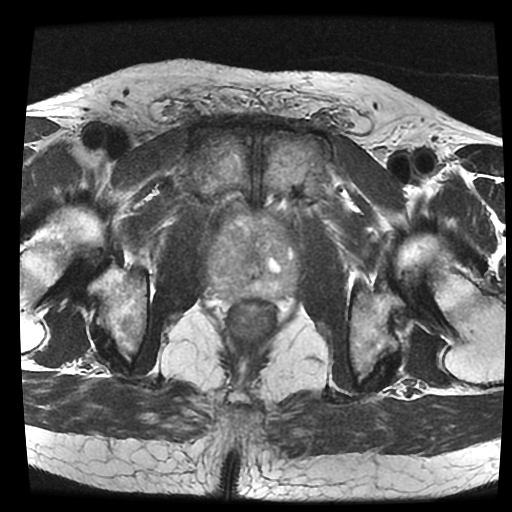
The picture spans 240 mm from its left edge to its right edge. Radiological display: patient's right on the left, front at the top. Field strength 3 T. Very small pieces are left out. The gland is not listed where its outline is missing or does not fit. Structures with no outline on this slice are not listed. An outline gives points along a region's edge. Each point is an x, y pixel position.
Findings: T2-weighted prostate MRI, transverse slice. The slice passes through the prostate at the apex. The prostate gland is at outline (254, 211) (272, 212) (292, 233) (300, 256) (298, 288) (280, 301) (223, 300) (207, 283) (210, 251) (232, 218). No lesion is outlined on this slice. The gland measures 43 mm transverse by 42 mm anteroposterior on this slice.